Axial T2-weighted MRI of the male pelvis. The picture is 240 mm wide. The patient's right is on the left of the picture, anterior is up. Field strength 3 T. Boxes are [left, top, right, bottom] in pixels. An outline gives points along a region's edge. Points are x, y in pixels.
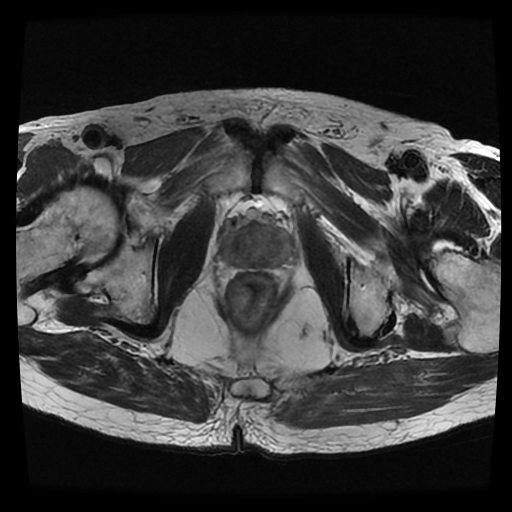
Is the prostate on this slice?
Yes.
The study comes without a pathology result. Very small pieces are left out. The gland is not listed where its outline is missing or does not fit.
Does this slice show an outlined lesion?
Yes, one.
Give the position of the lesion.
Box [230, 219, 240, 230].
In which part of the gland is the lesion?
In the right anterior gland.
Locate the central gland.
Box [231, 219, 288, 261].
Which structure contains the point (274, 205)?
The periprostatic fat.
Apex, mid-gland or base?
Mid-gland.
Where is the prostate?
Box [217, 211, 298, 273].